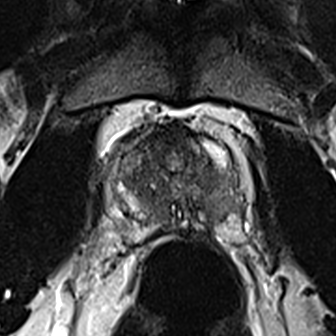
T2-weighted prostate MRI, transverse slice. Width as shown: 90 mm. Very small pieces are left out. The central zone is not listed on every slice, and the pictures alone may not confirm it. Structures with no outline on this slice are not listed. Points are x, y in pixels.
Position of the peripheral zone (PZ): (144, 202). Transition zone (TZ): (173, 156). Position of the central zone: (178, 188). On this slice the prostate is 31 mm wide and 23 mm front to back. The peripheral zone has higher T2 signal than the transition zone.